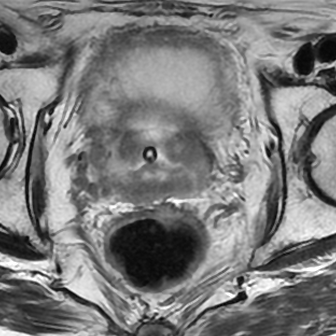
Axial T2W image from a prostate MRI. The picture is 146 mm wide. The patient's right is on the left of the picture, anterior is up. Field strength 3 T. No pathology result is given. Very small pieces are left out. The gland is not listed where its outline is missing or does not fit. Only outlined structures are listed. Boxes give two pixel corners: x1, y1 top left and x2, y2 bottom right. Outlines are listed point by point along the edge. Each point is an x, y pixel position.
This slice is at the base. The prostate gland is at box x1=81 y1=110 x2=220 y2=206. The periprostatic fat appears in 2 pieces: outline 69,90 79,91 81,98 86,132 79,149 80,178 91,202 81,211 77,228 52,233 48,210 50,133 53,114; outline 246,98 258,108 258,134 271,165 267,205 251,238 241,201 220,191 227,164 218,146 241,117. It lies on both sides of the gland. Lesion 1 lies in the gland on both sides of the midline, in 2 parts on this slice: box x1=89 y1=126 x2=115 y2=171; box x1=165 y1=132 x2=206 y2=168. Relative to the tissue around it, it is mildly hypointense. Lesion 2 lies in the prostate region, across the midline: box x1=127 y1=179 x2=174 y2=201. It measures 22 x 10 mm. Relative to the tissue around it, it is mildly hypointense. The gland measures 60 mm transverse by 42 mm anteroposterior on this slice.